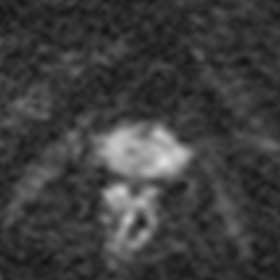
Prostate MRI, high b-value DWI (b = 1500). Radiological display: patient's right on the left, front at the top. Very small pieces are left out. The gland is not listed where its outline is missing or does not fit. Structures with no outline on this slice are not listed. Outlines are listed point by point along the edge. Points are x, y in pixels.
{"prostate gland": "outline (118, 111) (145, 111) (175, 123) (200, 147) (195, 181) (135, 185) (100, 170) (91, 160) (91, 140) (99, 121)", "lesion": "none outlined"}